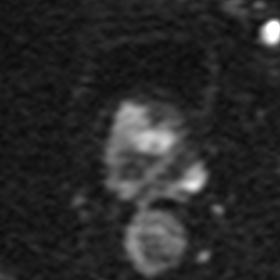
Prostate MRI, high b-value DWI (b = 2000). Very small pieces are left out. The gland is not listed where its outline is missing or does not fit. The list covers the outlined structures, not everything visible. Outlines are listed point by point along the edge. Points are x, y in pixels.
Position of the prostate: outline 125,94 173,98 192,113 203,149 217,164 217,182 206,201 194,209 154,205 129,213 99,197 95,135 113,103. This slice has no outlined lesion.